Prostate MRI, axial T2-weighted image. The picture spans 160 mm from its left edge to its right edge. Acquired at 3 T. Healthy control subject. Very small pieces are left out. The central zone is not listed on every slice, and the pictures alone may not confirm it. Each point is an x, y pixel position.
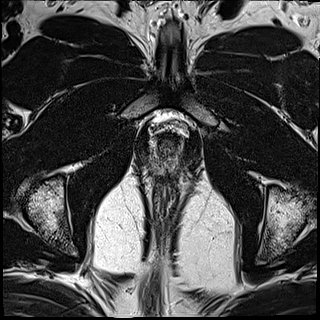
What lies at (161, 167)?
The peripheral zone (PZ).
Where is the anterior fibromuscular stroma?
(161, 136).